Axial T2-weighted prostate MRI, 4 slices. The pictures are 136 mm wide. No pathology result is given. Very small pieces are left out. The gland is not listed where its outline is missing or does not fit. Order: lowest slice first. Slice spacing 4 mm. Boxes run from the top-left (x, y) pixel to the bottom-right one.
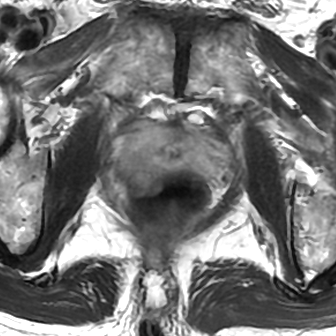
Picture 1, apex. Position of the prostate: box (108, 114) to (238, 213). The lesion is in the right side of the gland, at box (114, 144) to (174, 204).
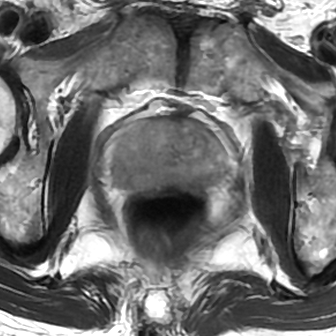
Picture 2, mid-gland. The prostate is at box (92, 100) to (243, 202). The lesion lies in the posterior gland on both sides of the midline: box (109, 136) to (228, 195).
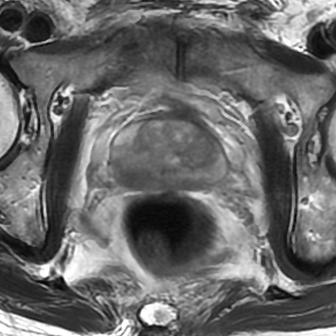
Picture 3, mid-gland. Prostate: box (101, 109) to (234, 202). The lesion lies in the right posterior gland, crossing the midline: box (108, 143) to (197, 196).
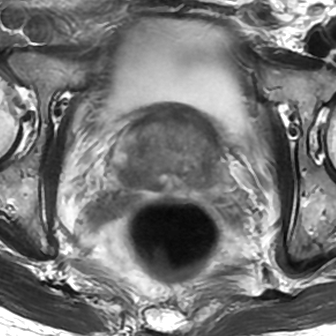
Picture 4, base. Prostate: box (100, 104) to (232, 203). The lesion is in the right posterior gland, at box (113, 136) to (176, 196).
Largest cross-section on picture 2: 61 x 41 mm (transverse x anteroposterior). The lesion: right posterior gland, crossing the midline, apex to base, outlined on pictures 1 to 4, largest on picture 2 (49 x 24 mm), about 8.4 mL; mildly hypointense to the adjacent tissue on picture 2.